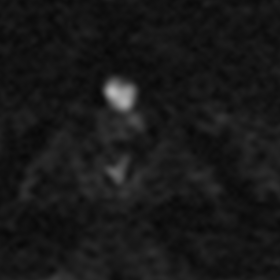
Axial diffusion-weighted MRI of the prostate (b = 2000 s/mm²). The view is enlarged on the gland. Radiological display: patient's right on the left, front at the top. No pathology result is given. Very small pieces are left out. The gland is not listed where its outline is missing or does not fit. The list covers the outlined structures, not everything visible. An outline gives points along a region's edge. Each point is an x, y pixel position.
The lesion (prostate region, mostly right of the midline): outline 103,66 129,66 141,74 145,82 145,113 141,117 133,121 110,121 98,113 90,84.